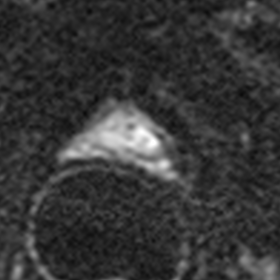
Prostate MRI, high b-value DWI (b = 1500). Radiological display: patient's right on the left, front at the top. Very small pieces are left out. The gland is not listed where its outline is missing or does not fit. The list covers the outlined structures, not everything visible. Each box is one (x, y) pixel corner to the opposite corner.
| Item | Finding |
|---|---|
| Prostate | box (75, 88) to (189, 182) |
| Lesion | left side of the gland; box (129, 122) to (169, 165); hyperintense to the adjacent tissue |